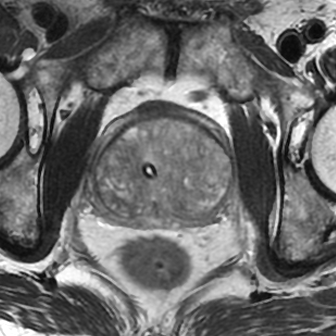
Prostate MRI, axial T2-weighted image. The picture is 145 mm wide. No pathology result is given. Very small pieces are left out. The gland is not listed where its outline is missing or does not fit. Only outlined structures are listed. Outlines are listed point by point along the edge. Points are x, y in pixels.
- Level: mid-gland.
- Prostate: outline (149, 98) (184, 102) (226, 129) (240, 167) (240, 190) (223, 223) (185, 233) (138, 232) (113, 228) (89, 210) (80, 190) (87, 150) (112, 118).
- Central gland: outline (144, 115) (193, 122) (227, 149) (235, 169) (231, 185) (199, 222) (127, 221) (97, 202) (91, 187) (96, 153) (123, 123).
- Periprostatic fat: outline (147, 66) (166, 78) (189, 69) (211, 72) (234, 112) (232, 141) (217, 121) (170, 99) (150, 99) (119, 114) (97, 133) (107, 94) (129, 73). It is outlined anterior to the prostate. In the midline the fat in front of the gland is 10 mm thick. Fat-to-gland area ratio on this slice: about 0.3.
- This slice has no outlined lesion.
- On this slice the prostate is 68 mm wide and 57 mm front to back.
- About 70% of the gland's area here is central gland.